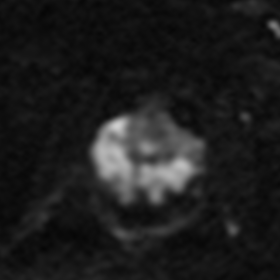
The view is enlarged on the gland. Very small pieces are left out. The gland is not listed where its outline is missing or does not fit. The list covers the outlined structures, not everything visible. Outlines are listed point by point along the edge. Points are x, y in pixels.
- DWI of the prostate at b = 1500 s/mm², axial slice.
- Position of the prostate: outline (139, 93) (171, 97) (179, 115) (206, 139) (213, 175) (198, 202) (161, 213) (105, 216) (94, 212) (86, 195) (80, 157) (83, 136) (107, 104).
- The lesion is in the right side of the gland, crossing the midline, at outline (111, 113) (130, 118) (128, 143) (143, 161) (201, 158) (198, 182) (173, 199) (150, 205) (135, 199) (108, 206) (93, 172) (90, 149) (97, 128). It occupies about 45% of the gland on this slice. It is markedly hyperintense to the adjacent prostate tissue.